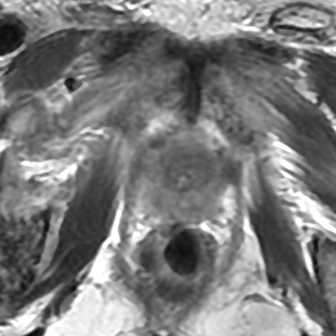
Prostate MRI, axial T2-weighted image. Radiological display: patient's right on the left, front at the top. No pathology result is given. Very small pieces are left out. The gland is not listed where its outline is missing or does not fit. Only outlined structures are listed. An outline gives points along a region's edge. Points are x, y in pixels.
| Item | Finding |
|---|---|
| Level | apex |
| Prostate gland | outline 193,130 230,144 231,202 218,215 185,221 130,213 117,194 125,165 140,148 |
| Central gland | outline 187,141 215,158 219,179 195,197 173,197 158,182 160,159 174,142 |
| Periprostatic fat | outline 173,102 180,102 183,105 181,120 157,139 137,141 136,133 140,122 157,108; outline 198,115 213,117 225,126 230,135 217,137 198,130 195,127 195,118; anterior to the gland |
| Lesion | none outlined |